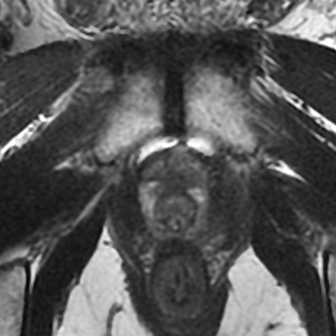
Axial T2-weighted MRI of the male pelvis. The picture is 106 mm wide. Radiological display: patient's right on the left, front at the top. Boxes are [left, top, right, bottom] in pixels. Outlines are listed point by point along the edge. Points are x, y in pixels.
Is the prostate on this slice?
Yes.
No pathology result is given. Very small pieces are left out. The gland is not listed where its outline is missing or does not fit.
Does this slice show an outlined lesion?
No.
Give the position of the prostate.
(172, 196).
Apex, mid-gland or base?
Apex.
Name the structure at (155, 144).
The periprostatic adipose tissue.